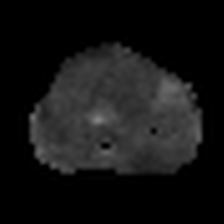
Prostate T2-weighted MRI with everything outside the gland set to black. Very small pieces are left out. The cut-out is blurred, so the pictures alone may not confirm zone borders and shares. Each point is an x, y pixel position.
Picture 1. The central gland is at (109, 94).
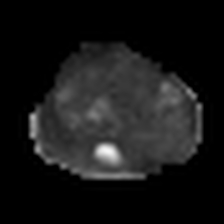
Picture 2. The central gland is at (105, 90).
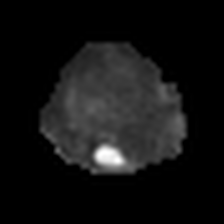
Picture 3. Central gland: (108, 87).
{"central gland": "about 55% of the outlined gland", "peripheral zone": "about 45% of the outlined gland"}